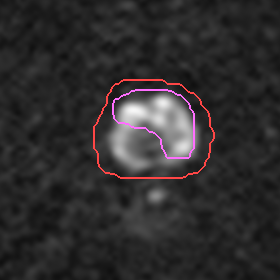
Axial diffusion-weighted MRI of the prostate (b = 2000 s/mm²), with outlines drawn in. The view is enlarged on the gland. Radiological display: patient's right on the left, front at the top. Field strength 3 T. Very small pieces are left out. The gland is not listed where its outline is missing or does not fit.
- The red line outlines the prostate gland.
- Outlined in magenta: a lesion in the gland on both sides of the midline.
The lesion is markedly hyperintense to the adjacent prostate tissue.